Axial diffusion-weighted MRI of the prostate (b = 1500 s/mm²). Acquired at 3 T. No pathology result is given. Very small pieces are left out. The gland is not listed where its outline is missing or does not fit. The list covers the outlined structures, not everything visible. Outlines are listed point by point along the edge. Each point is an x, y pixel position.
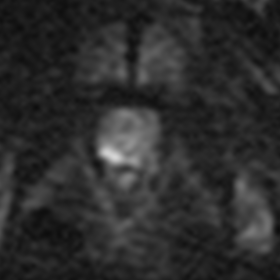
Prostate: outline 106,101 152,101 166,111 173,151 157,174 112,178 89,166 85,118 94,105. The lesion is in the right posterior gland, at outline 102,130 147,157 136,168 105,167 92,151 92,140. It is hyperintense to the adjacent prostate tissue.